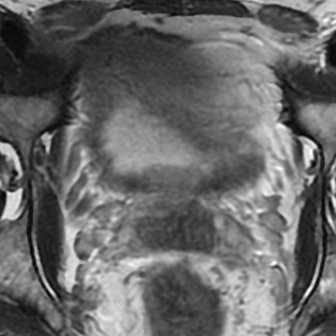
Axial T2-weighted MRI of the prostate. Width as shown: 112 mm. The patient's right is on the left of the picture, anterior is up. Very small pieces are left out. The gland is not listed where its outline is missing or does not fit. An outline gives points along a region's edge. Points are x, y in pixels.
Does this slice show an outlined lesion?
Yes, one.
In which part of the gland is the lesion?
In the prostate region, across the midline.
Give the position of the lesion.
Outline (190, 196) (208, 198) (215, 210) (217, 246) (212, 258) (203, 263) (146, 257) (130, 231) (130, 221) (147, 210) (172, 210).